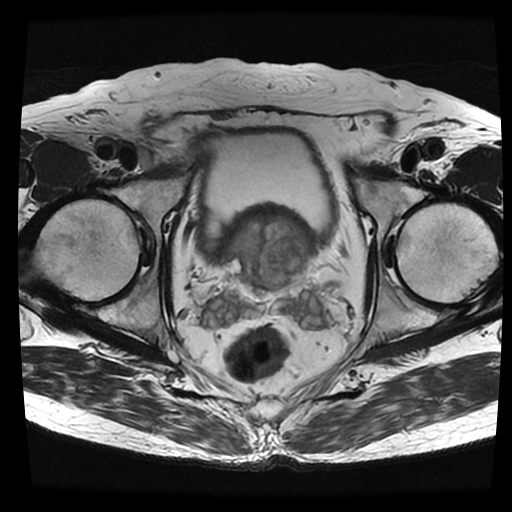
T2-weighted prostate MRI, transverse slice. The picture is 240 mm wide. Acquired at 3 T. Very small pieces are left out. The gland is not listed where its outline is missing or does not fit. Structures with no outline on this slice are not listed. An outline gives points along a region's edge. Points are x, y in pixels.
This slice is at the base. The prostate is at outline 260,209 304,224 317,245 309,274 280,294 250,288 225,268 231,232. No lesion is outlined on this slice.